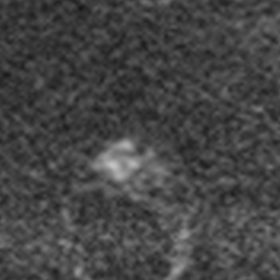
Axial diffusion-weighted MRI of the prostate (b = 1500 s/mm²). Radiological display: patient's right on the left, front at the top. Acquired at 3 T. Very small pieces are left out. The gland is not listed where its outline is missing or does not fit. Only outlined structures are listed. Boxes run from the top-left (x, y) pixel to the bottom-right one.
The prostate gland is at box (82, 124) to (193, 210). The lesion lies in the left side of the gland, crossing the midline: box (120, 146) to (180, 204). It takes up about 35% of the gland's cross-section.